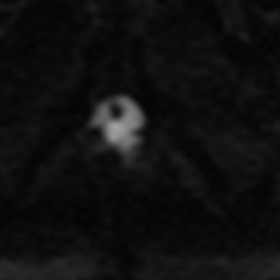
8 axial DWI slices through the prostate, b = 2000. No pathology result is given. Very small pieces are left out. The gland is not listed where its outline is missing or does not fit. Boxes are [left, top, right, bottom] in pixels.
Picture 1. The prostate is at box [80, 88, 152, 170]. The lesion lies in the right side of the gland: box [97, 112, 131, 149].
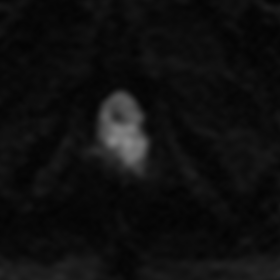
Picture 2. Prostate: box [87, 81, 155, 187]. The lesion lies in the gland on both sides of the midline: box [97, 119, 148, 170].
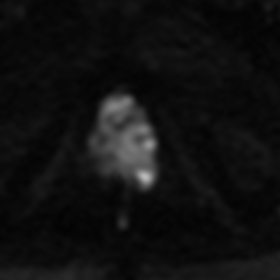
Picture 3. Prostate: box [87, 81, 172, 200]. The lesion lies in the gland on both sides of the midline: box [94, 115, 166, 194].
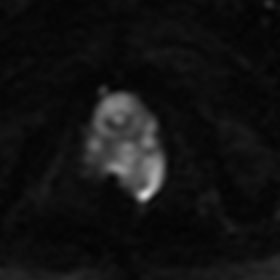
Picture 4. Prostate: box [77, 84, 179, 214]. The lesion is in the left posterior gland, crossing the midline, at box [98, 136, 172, 207].
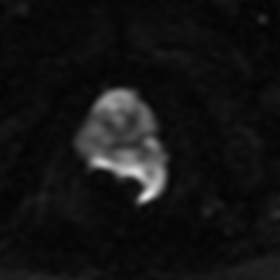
Picture 5. Position of the prostate: box [70, 81, 179, 218]. The lesion lies in the left posterior gland, crossing the midline: box [84, 132, 172, 207].
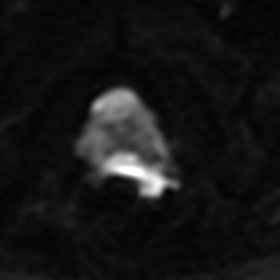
Picture 6. Position of the prostate: box [67, 78, 200, 207]. The lesion is in the posterior gland on both sides of the midline, at box [94, 142, 192, 200].
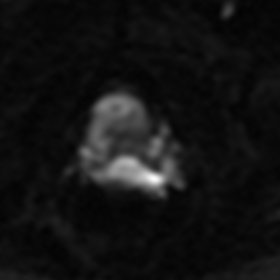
Picture 7. The prostate is at box [73, 81, 189, 200]. The lesion (prostate region, mostly left of the midline): box [108, 150, 172, 194].
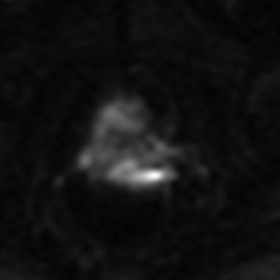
Picture 8. The prostate is at box [73, 88, 189, 197]. The lesion is in the left posterior gland, at box [125, 163, 179, 187].
Summary: The lesion is in the posterior gland on both sides of the midline, on pictures 1 to 8; hyperintense to the adjacent tissue on picture 3.